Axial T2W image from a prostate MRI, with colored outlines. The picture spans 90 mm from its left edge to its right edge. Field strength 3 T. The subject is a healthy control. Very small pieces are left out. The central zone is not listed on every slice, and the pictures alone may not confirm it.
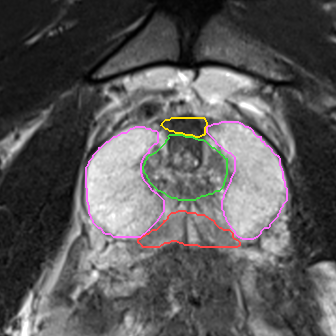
Outlines: Yellow: the anterior fibromuscular stroma. Outlined in red: the central zone (CZ). Outlined in magenta: the peripheral zone. Green: the transition zone.
The peripheral zone is hyperintense to the transition zone.